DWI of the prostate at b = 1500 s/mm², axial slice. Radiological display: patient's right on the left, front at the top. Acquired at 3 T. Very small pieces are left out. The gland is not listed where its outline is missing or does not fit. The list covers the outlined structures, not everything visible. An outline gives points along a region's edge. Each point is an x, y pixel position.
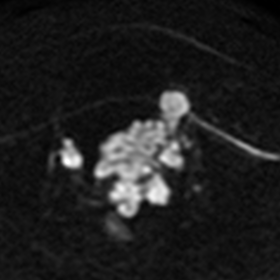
Prostate gland: outline 161,92 183,92 196,99 196,109 188,118 172,120 172,133 184,150 184,169 181,177 170,179 167,207 144,208 137,217 132,206 106,208 97,201 105,190 105,181 92,180 86,170 63,172 58,152 65,140 79,142 84,149 92,149 116,123 153,118. Lesion 1 (left side of the gland, crossing the midline): outline 161,92 183,92 196,99 196,109 188,118 166,120 184,150 181,177 170,177 164,170 158,174 170,188 167,207 151,208 144,180 141,184 138,217 132,206 106,208 97,196 114,181 89,177 89,152 116,123 133,118 155,118. It takes up about 85% of the gland's cross-section. Lesion 2 (right side of the gland): outline 68,139 79,142 86,154 86,165 73,173 63,172 58,162 58,152.